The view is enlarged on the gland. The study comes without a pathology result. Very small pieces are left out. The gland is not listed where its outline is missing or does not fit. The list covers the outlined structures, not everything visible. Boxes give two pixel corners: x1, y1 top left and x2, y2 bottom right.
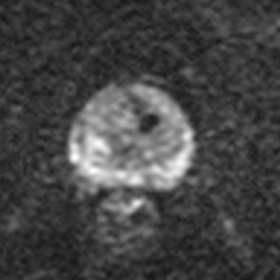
Prostate MRI, high b-value DWI (b = 1500). Prostate gland: box x1=67 y1=81 x2=201 y2=198. The lesion is in the left posterior gland, at box x1=134 y1=151 x2=193 y2=186. It is hyperintense to the adjacent prostate tissue.